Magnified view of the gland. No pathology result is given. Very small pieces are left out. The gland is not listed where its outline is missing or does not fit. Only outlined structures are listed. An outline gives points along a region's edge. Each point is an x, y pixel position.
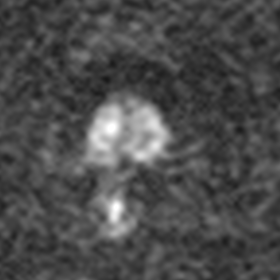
Findings: DWI of the prostate at b = 2000 s/mm², axial slice. Position of the prostate: outline (104, 91) (143, 95) (169, 113) (173, 152) (156, 170) (111, 175) (90, 165) (89, 115). This slice has no outlined lesion.